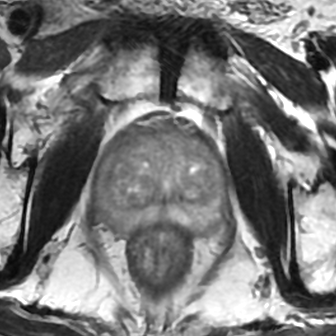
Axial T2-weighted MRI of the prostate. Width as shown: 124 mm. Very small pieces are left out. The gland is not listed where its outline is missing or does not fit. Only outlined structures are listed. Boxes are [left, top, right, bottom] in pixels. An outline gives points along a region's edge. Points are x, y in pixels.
{"prostate": "box [90, 109, 227, 241]", "central gland": "box [104, 132, 216, 213]", "periprostatic fat": "outline 137,95 149,95 151,99 158,101 188,97 204,104 217,118 223,130 223,148 218,147 211,133 200,124 166,109 149,109 135,114 117,125 99,142 101,123 108,107 119,100; anterior to the gland", "lesion": "none outlined", "gland size": "51 x 49 mm (transverse x anteroposterior)", "central gland share": "about 50% of the gland's area"}